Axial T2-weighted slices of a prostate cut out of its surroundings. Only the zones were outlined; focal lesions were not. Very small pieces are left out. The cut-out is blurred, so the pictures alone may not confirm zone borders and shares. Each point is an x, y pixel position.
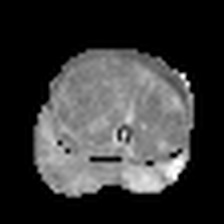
Picture 1. Central gland: (121, 103).
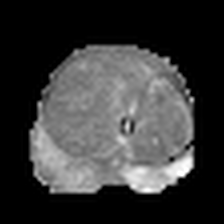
Picture 2. The central gland is at (121, 99).
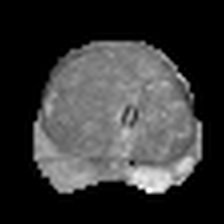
Picture 3. Central gland: (127, 98).
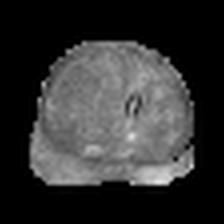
Picture 4. The central gland is at (120, 99).
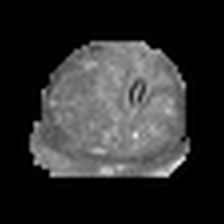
Picture 5. Position of the central gland: (120, 100).
About 75% of the outlined gland is central gland. The peripheral zone accounts for about 25% of the outlined gland volume.